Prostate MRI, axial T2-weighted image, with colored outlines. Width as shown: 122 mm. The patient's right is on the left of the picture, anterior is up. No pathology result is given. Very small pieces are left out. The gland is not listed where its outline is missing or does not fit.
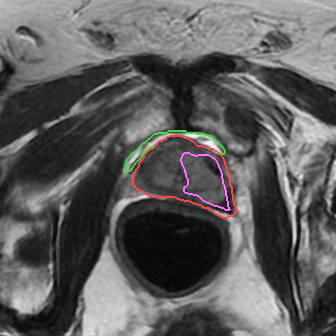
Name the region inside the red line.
The prostate gland.
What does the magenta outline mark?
A lesion in the left side of the gland.
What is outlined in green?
The periprostatic adipose tissue.